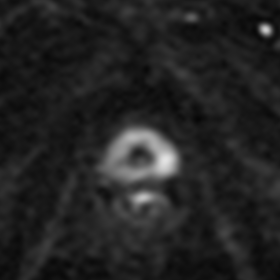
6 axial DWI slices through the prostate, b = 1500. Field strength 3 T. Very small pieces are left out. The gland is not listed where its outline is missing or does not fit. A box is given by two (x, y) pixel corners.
Picture 1. The prostate is at box (93, 121)-(197, 195). The lesion is in the left side of the gland, at box (149, 136)-(186, 180).
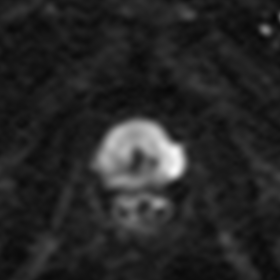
Picture 2. The prostate is at box (82, 110)-(200, 195). The lesion is in the left side of the gland, at box (156, 140)-(189, 187).
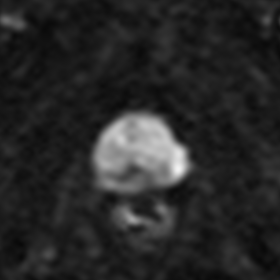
Picture 3. Position of the prostate: box (79, 103)-(211, 198). The lesion is in the left side of the gland, at box (156, 136)-(200, 187).
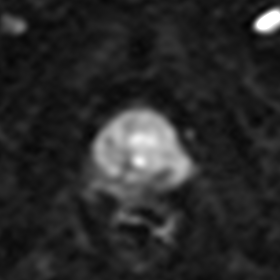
Picture 4. The prostate is at box (79, 103)-(200, 213).
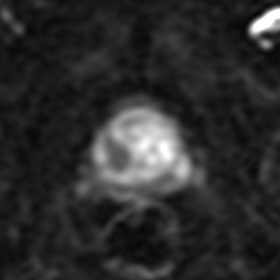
Picture 5. Prostate: box (75, 92)-(208, 213).
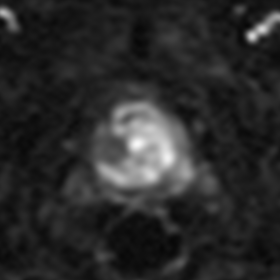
Picture 6. The prostate is at box (71, 84)-(211, 210).
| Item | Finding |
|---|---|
| Gland | largest cross-section on picture 6 |
| Lesion | left side of the gland; pictures 1 to 3, largest on picture 3; hyperintense to the adjacent tissue on picture 3 |